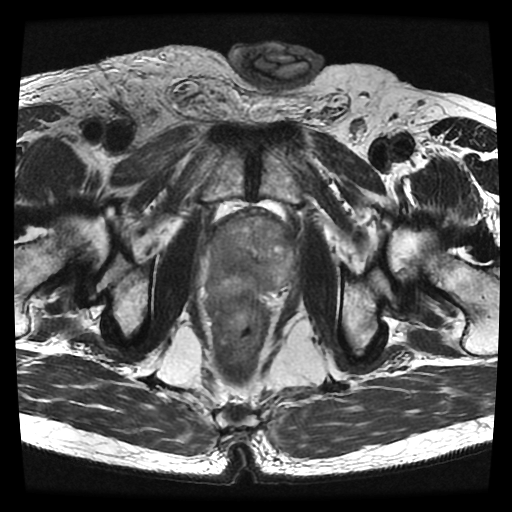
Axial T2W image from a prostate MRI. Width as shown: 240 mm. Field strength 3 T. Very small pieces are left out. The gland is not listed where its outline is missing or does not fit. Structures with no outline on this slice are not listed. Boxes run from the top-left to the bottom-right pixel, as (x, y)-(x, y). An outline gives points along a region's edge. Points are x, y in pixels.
Findings: Prostate gland: box (206, 214)-(296, 299). Periprostatic fat: outline (266, 198) (280, 199) (288, 210) (290, 221) (283, 221) (269, 210) (250, 207) (229, 214) (217, 222) (211, 223) (218, 205) (225, 200) (255, 202). It is outlined anterior to the prostate. The lesion (right side of the gland, crossing the midline): box (210, 221)-(274, 296). Size on this slice: 36 x 29 mm. It occupies about 50% of the gland on this slice.